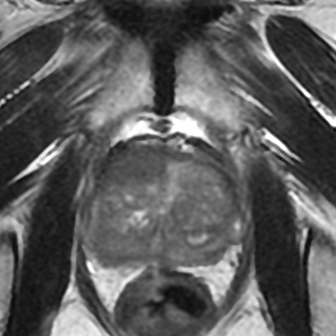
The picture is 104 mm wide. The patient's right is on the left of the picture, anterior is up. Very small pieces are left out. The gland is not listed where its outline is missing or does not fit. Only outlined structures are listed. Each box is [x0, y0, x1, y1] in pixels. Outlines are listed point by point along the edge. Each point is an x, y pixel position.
- Axial T2-weighted MRI of the prostate.
- Prostate gland: box [79, 136, 247, 275].
- Central gland: box [96, 145, 236, 241].
- Periprostatic adipose tissue: outline 176,106 191,106 197,109 206,118 223,152 207,147 190,136 170,138 139,136 109,148 99,148 102,137 124,112 147,109 159,114. It lies anterior to the gland. In the midline the fat in front of the gland is 8 mm thick. Its area is about 0.2 times that of the gland on this slice.
- Lesion 1 (right anterior central gland): box [108, 148, 168, 188]. It measures 19 x 12 mm. It is hypointense to the adjacent prostate tissue.
- Lesion 2 lies in the right posterior peripheral zone: box [88, 230, 136, 268]. It measures 16 x 10 mm.
- On this slice the prostate is 52 mm wide and 44 mm front to back.
- About 55% of the gland's area here is central gland.